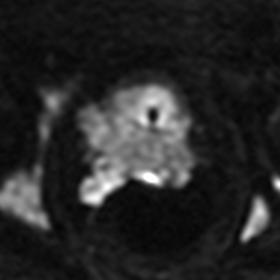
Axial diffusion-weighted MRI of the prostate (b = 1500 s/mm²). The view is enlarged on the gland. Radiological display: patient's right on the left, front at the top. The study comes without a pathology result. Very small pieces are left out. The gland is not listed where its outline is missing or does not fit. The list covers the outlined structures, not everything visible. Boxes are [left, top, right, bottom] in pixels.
- The lesion (prostate region, across the midline): box [126, 162, 170, 191].